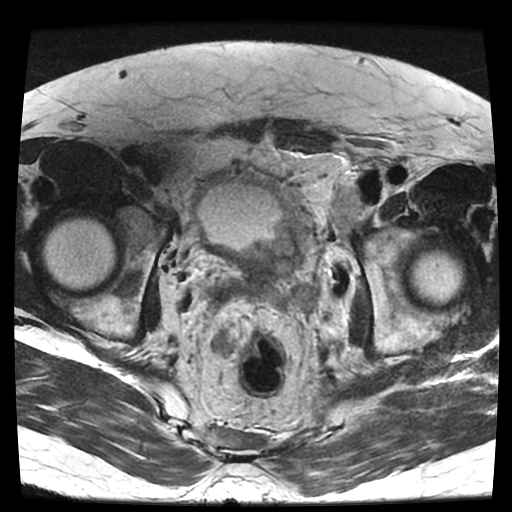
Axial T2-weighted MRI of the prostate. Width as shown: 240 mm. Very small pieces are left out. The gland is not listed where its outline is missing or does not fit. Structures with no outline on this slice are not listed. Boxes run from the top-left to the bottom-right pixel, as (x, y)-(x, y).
{"lesion": "prostate region, mostly left of the midline, in 2 parts on this slice; box (237, 237)-(304, 286); box (287, 284)-(319, 314)"}